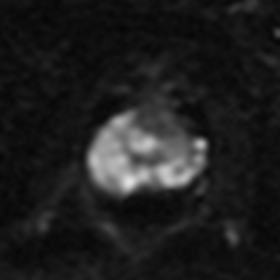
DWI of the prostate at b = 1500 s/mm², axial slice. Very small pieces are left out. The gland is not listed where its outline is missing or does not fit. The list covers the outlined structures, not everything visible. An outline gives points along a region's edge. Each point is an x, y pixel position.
{"prostate gland": "outline (119, 100) (126, 100) (145, 124) (212, 131) (217, 153) (192, 188) (174, 197) (140, 193) (129, 199) (109, 199) (87, 188) (82, 170) (87, 128) (100, 111)", "lesion": "right posterior gland, crossing the midline; outline (100, 130) (116, 130) (136, 160) (192, 157) (193, 177) (181, 186) (140, 183) (104, 189) (96, 184); about 35% of the gland's cross-section; hyperintense to the adjacent tissue"}